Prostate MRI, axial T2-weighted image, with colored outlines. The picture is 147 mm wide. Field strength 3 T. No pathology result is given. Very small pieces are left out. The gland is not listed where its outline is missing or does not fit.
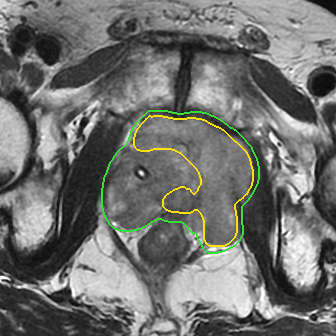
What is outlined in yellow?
A lesion in the left side of the gland, crossing the midline.
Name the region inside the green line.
The prostate gland.